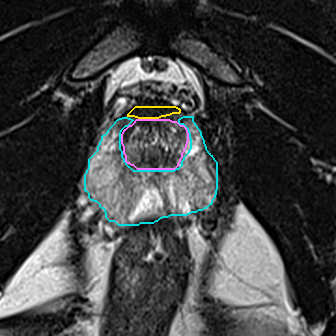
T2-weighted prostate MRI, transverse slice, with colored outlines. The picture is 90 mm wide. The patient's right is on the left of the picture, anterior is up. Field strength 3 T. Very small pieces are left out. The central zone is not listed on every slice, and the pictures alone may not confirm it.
Outlines: Yellow: the anterior fibromuscular stroma. Cyan: the peripheral zone (PZ). Outlined in magenta: the transition zone.
On this slice the prostate is 36 mm wide and 32 mm front to back. The peripheral zone has higher T2 signal than the transition zone.